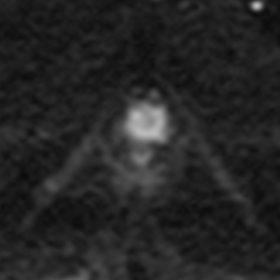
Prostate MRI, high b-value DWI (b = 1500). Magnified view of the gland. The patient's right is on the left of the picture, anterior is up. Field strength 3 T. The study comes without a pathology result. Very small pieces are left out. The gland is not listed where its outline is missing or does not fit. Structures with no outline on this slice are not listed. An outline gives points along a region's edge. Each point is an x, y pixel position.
- The prostate is at outline 124,94 173,97 183,116 182,145 161,154 118,147 116,99.
- This slice has no outlined lesion.